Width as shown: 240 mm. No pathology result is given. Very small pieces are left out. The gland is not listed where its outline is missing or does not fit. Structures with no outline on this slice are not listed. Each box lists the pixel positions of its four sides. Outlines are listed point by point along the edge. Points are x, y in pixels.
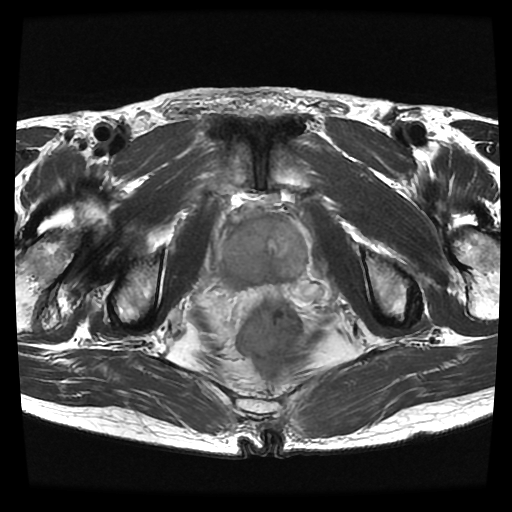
- Axial T2-weighted MRI of the prostate.
- Prostate gland: box left=215, top=204, right=309, bottom=290.
- Position of the periprostatic adipose tissue: outline (275, 188) (285, 190) (308, 212) (318, 235) (321, 249) (320, 262) (327, 271) (331, 281) (331, 293) (312, 277) (313, 259) (311, 244) (300, 223) (276, 202) (250, 201) (233, 210) (222, 221) (213, 247) (213, 263) (216, 271) (215, 284) (202, 299) (194, 302) (182, 302) (182, 295) (188, 283) (194, 259) (223, 198) (232, 191). It is outlined anterior to and on both sides of the prostate. Anterior midline fat thickness: 5 mm. Fat-to-gland area ratio on this slice: about 0.6.
- The lesion (right side of the gland, crossing the midline): box left=223, top=218, right=280, bottom=287. Size on this slice: 34 x 24 mm. It takes up about 40% of the gland's cross-section.